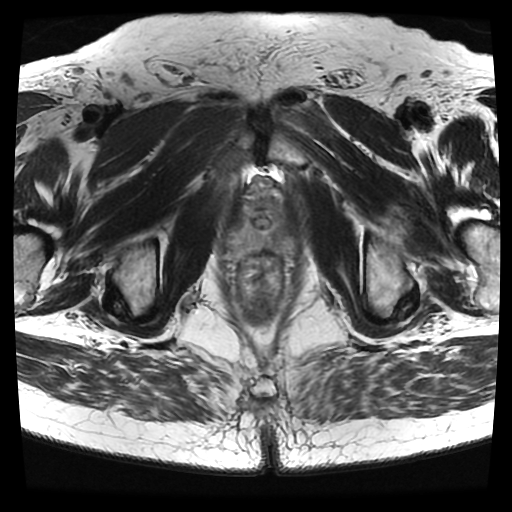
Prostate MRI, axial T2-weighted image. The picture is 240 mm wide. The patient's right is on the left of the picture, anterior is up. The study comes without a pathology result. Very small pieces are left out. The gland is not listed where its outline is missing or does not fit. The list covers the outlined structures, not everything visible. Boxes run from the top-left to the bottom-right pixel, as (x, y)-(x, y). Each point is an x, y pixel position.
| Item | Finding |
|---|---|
| Level | apex |
| Prostate | box (216, 174)-(301, 262) |
| Periprostatic fat | (271, 169); anterior to the gland; 5 mm thick in the anterior midline |
| Lesion | none outlined |